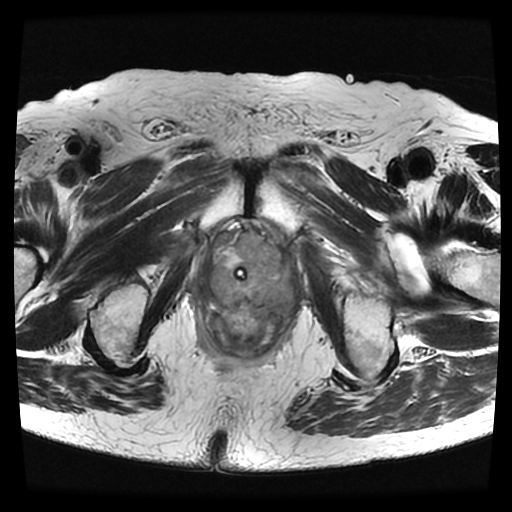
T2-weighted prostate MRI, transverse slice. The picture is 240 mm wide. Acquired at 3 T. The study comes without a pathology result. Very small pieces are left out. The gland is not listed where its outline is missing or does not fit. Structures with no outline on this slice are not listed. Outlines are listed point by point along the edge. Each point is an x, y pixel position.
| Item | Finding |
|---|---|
| Prostate gland | outline (257, 215) (280, 218) (302, 255) (301, 308) (283, 331) (246, 316) (212, 313) (200, 284) (202, 258) (216, 235) (234, 217) |
| Lesion | left side of the gland, in 2 parts on this slice; outline (243, 229) (260, 231) (275, 242) (281, 253) (278, 274) (262, 272) (238, 254) (236, 242); outline (287, 260) (292, 261) (295, 273) (295, 311) (291, 319) (274, 326) (257, 316) (255, 309) (280, 280); about 30% of the gland's cross-section |